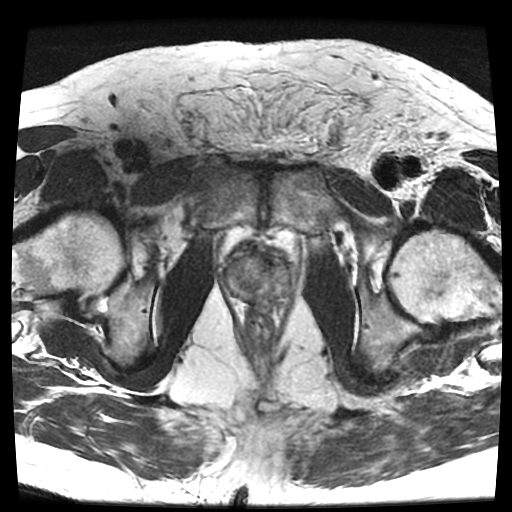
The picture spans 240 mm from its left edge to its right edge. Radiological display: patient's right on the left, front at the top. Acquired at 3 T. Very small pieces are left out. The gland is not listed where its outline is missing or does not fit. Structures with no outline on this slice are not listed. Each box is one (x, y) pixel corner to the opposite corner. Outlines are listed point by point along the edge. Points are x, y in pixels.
Prostate MRI, axial T2-weighted image. Prostate gland: box (219, 237) to (297, 322). Periprostatic adipose tissue: outline 242,215 249,216 253,222 265,224 287,222 298,227 303,233 303,251 300,262 297,255 286,245 265,236 254,234 243,236 232,241 217,263 211,266 213,239 231,221 240,218. It is outlined anterior to and on both sides of the prostate. In the midline the fat in front of the gland is 6 mm thick. The lesion is in the left side of the gland, crossing the midline, at outline 250,240 264,241 285,250 290,256 292,268 290,296 270,317 258,316 252,311 252,303 265,294 269,278 266,266 252,257 229,261 229,254 236,245. It measures 38 x 27 mm. It occupies about 45% of the gland on this slice. The gland measures 37 mm transverse by 40 mm anteroposterior on this slice.